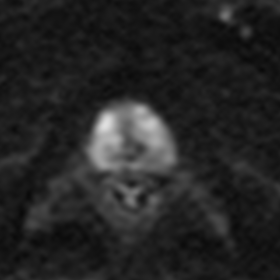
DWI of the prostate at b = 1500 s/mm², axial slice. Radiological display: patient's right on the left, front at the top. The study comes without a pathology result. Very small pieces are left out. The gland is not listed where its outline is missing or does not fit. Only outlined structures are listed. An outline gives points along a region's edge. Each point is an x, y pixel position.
- The prostate gland is at outline 115,92 143,95 166,114 185,146 185,169 177,177 95,181 86,172 82,125 94,104.
- The lesion is in the right side of the gland, at outline 98,107 117,107 128,125 124,152 107,163 98,162 90,147 90,125. It is hyperintense to the adjacent prostate tissue.